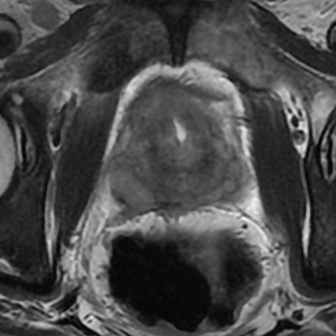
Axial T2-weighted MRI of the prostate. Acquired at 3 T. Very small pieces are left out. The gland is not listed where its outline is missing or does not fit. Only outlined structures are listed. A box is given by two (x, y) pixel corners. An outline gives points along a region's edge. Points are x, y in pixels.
Findings: The prostate is at box (112, 81)-(249, 220). The periprostatic fat is at outline (202, 55) (213, 57) (222, 65) (239, 83) (249, 101) (254, 151) (261, 168) (273, 237) (256, 225) (226, 212) (226, 208) (234, 208) (248, 199) (249, 172) (235, 149) (223, 109) (206, 89) (157, 77) (129, 95) (118, 118) (110, 148) (108, 232) (85, 243) (85, 228) (96, 207) (98, 152) (117, 90) (131, 75) (164, 56) (173, 62) (187, 63). It lies anterior to and on both sides of the gland. The lesion lies in the gland on both sides of the midline: box (113, 87)-(238, 207). It occupies about 80% of the gland on this slice.